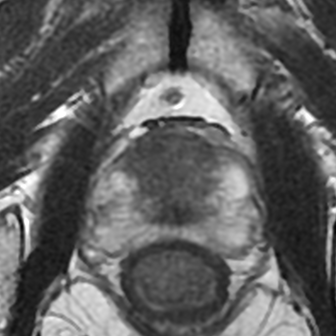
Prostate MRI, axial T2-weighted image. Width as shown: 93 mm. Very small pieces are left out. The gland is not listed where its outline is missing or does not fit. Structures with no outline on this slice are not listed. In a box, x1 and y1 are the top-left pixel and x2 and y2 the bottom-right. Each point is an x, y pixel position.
Level: mid-gland. Position of the prostate gland: box x1=90 y1=121 x2=256 y2=249. The central gland is at (172, 173). Periprostatic adipose tissue: (165, 96). It is outlined anterior to the prostate. Anterior midline fat thickness: 14 mm. Its area is about 0.3 times that of the gland on this slice. The lesion (left anterior central gland, crossing the midline): (177, 149). Size on this slice: 19 x 10 mm.